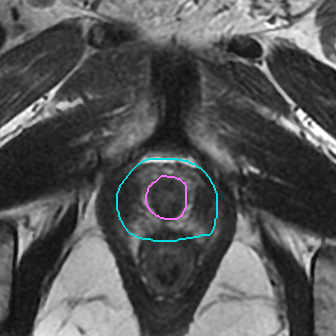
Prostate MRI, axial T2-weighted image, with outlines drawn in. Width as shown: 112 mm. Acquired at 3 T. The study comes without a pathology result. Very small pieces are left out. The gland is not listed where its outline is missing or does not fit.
The magenta line outlines the central gland. The cyan line outlines the prostate.
Level: apex. The gland measures 32 mm transverse by 27 mm anteroposterior on this slice. About 25% of the gland's area here is central gland.